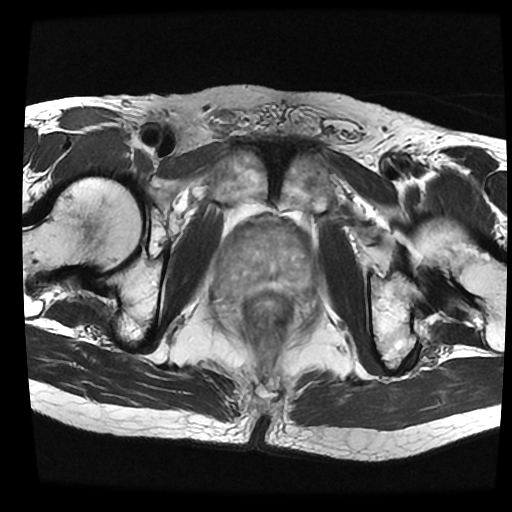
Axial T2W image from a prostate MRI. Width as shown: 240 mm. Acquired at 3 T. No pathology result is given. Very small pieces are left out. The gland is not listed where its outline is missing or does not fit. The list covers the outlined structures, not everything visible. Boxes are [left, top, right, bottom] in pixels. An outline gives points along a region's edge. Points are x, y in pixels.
- Prostate gland: box [214, 214, 313, 299].
- Position of the central gland: box [232, 220, 301, 276].
- Position of the periprostatic adipose tissue: outline 254,199 278,207 283,212 300,210 313,216 321,232 320,251 318,253 314,251 311,241 298,225 275,214 254,214 230,228 226,233 220,234 222,217 225,211 237,202. It is outlined anterior to and on both sides of the prostate. Anterior midline fat thickness: 4 mm.
- This slice has no outlined lesion.
- The gland measures 46 mm transverse by 40 mm anteroposterior on this slice.